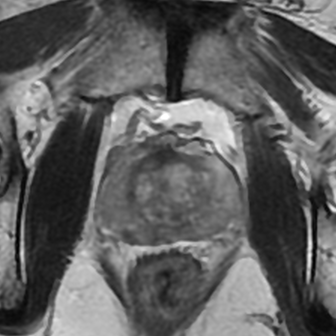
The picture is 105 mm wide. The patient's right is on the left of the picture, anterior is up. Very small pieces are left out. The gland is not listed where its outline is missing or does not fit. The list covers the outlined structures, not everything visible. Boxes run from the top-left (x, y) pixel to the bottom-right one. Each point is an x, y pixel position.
{"study": "Axial T2-weighted MRI of the prostate", "level": "mid-gland", "prostate": "box (93, 131) to (246, 248)", "central gland": "(171, 191)", "periprostatic fat": "(214, 120); anterior to and on both sides of the gland", "lesion": "right posterior peripheral zone; (130, 234); 9 x 5 mm", "central gland share": "about 40% of the gland's area"}